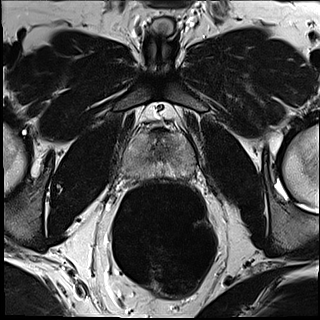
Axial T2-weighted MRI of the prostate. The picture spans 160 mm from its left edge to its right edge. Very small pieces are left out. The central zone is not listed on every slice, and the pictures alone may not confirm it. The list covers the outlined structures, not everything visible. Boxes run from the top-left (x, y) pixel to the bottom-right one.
{"peripheral zone": "right box (123, 133) to (156, 177); left box (166, 131) to (195, 178)", "transition zone": "box (150, 134) to (175, 162)", "anterior fibromuscular stroma (AFMS)": "box (151, 127) to (171, 132)", "peripheral zone signal": "hyperintense to the transition zone"}